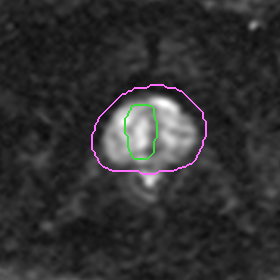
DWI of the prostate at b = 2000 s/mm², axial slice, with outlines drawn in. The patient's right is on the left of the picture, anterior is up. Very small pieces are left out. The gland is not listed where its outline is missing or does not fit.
Outlined in magenta: the prostate gland. Outlined in green: a lesion in the right side of the gland, crossing the midline.
The lesion is hyperintense to the adjacent prostate tissue.